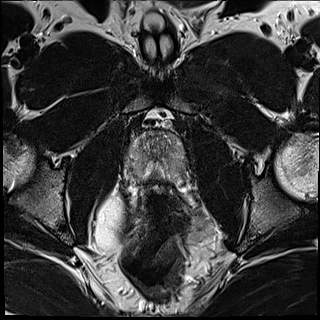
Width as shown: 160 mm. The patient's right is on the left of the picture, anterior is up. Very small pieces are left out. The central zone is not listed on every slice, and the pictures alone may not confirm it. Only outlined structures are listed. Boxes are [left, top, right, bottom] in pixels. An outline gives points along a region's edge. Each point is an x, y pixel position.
T2-weighted prostate MRI, transverse slice. The peripheral zone is at outline 144,132 142,139 143,151 149,158 155,162 170,152 170,140 166,136 168,133 173,133 182,140 185,162 179,174 175,177 168,177 163,174 158,166 156,167 147,180 136,178 132,174 128,166 129,151 135,139. The transition zone is at box [142, 136, 170, 160]. The anterior fibromuscular stroma is at box [145, 131, 167, 136]. The peripheral zone is hyperintense to the transition zone.